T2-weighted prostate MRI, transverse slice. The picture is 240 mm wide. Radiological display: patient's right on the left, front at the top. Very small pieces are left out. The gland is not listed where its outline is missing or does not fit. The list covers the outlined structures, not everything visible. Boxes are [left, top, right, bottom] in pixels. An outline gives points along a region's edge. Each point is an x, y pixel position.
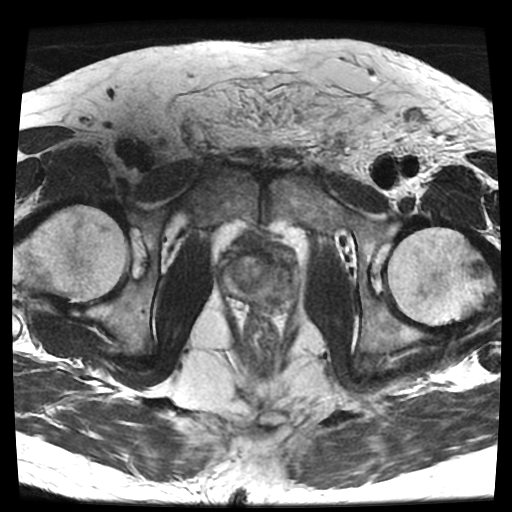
Findings: The prostate gland is at box [217, 229, 306, 315]. Position of the periprostatic adipose tissue: outline 237,209 256,217 262,222 272,218 292,218 300,222 310,232 310,261 307,261 306,249 291,237 244,225 229,234 217,253 217,261 213,266 209,266 208,253 211,232 222,218. It is outlined anterior to and on both sides of the prostate. The lesion is in the left side of the gland, crossing the midline, at outline 243,231 256,233 265,239 294,245 299,250 302,258 301,287 297,298 288,307 273,310 263,304 264,296 273,285 272,263 269,258 263,255 247,255 235,260 225,260 231,244. Size on this slice: 41 x 29 mm. It takes up about 50% of the gland's cross-section. On this slice the prostate is 42 mm wide and 40 mm front to back.